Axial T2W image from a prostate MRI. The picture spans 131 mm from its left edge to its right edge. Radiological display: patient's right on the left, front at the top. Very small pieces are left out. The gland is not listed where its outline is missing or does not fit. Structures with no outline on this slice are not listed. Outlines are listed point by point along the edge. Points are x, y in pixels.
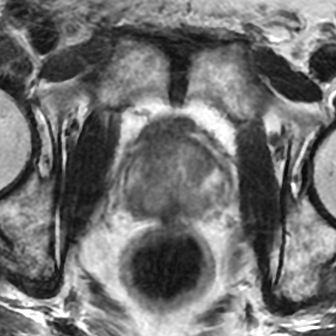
Position of the prostate gland: outline 156,112 196,120 218,139 227,167 223,201 214,212 150,221 120,206 114,191 117,162. Periprostatic fat: outline 148,96 161,97 169,103 187,99 208,100 224,112 235,125 244,146 247,175 247,193 242,204 242,221 233,221 223,211 227,193 227,152 223,144 210,128 200,121 184,119 169,113 157,113 141,126 111,173 112,199 115,208 82,227 100,201 100,166 112,150 112,141 117,135 117,122 124,105 139,97. It is outlined anterior to and on both sides of the prostate. In the midline the fat in front of the gland is 4 mm thick. Fat-to-gland area ratio on this slice: about 0.6. The lesion (gland on both sides of the midline, in 2 parts on this slice): outline 162,118 174,118 179,123 186,145 183,150 164,155 158,170 172,184 205,198 206,205 195,212 151,217 142,214 122,194 121,169; outline 187,141 194,141 212,161 211,172 197,184 186,178. It occupies about 55% of the gland on this slice. Relative to the tissue around it, it is mildly hypointense. On this slice the prostate is 43 mm wide and 42 mm front to back.